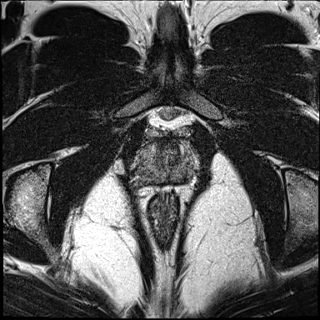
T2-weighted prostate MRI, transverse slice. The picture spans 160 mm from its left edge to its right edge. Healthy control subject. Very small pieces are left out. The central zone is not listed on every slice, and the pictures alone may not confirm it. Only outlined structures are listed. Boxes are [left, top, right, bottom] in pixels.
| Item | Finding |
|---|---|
| Peripheral zone (PZ) | right box [137, 143, 165, 181]; left box [173, 142, 197, 183] |
| Transition zone | box [155, 143, 183, 166] |
| Anterior fibromuscular stroma (AFMS) | box [157, 138, 179, 143] |
| Transition zone share | about 25% of the gland's area |
| Peripheral zone signal | hyperintense to the transition zone |